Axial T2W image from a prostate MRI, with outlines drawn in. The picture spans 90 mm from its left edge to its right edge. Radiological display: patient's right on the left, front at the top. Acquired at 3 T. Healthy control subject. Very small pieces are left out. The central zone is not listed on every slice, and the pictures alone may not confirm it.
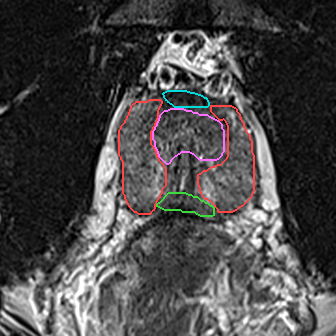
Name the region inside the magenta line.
The transition zone.
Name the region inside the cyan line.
The anterior fibromuscular stroma (AFMS).
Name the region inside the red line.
The peripheral zone (PZ).
On this slice the prostate is 36 mm wide and 34 mm front to back.